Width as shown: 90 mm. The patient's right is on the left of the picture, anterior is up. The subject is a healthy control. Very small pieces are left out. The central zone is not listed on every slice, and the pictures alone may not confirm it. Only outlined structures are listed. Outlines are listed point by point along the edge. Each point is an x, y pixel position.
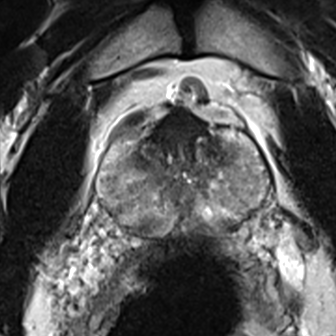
Axial T2-weighted MRI of the prostate. The peripheral zone lies on both sides: on the right at outline 141,127 149,133 133,147 133,161 176,206 168,237 137,237 115,224 97,194 95,175 110,146; on the left at outline 217,131 235,131 254,142 269,187 269,197 228,233 208,233 186,214 189,202 234,160 234,152. Position of the transition zone: outline 204,134 226,142 232,161 208,180 201,194 176,205 165,189 144,177 133,160 133,148 149,137 157,144 177,146. Position of the central zone: outline 180,214 193,219 198,224 198,233 174,235 172,226 179,223. The anterior fibromuscular stroma (AFMS) is at outline 178,110 188,110 204,118 210,131 186,142 158,142 151,127. The peripheral zone is hyperintense to the transition zone.